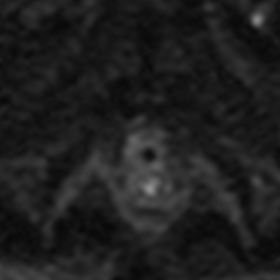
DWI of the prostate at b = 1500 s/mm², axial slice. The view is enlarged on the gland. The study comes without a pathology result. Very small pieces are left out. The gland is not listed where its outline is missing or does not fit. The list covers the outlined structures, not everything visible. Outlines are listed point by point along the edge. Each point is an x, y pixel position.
- Prostate: outline (135, 123) (156, 123) (165, 131) (170, 164) (164, 172) (129, 176) (122, 168) (117, 150).
- This slice has no outlined lesion.